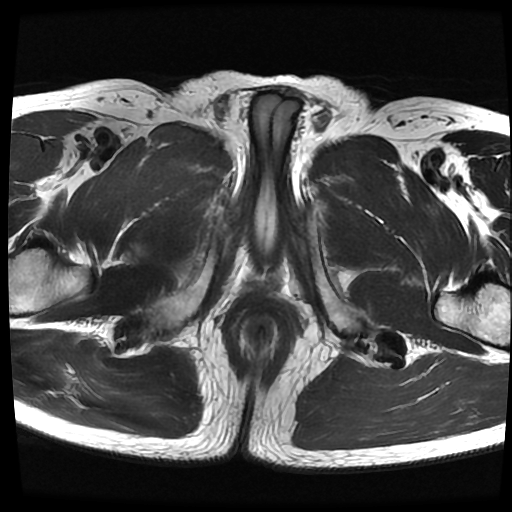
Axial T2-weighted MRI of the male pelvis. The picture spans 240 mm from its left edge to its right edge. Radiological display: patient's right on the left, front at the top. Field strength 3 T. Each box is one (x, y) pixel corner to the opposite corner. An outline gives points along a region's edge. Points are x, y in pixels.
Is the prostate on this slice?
The prostate is not on this slice. The slice is inferior to the prostate apex.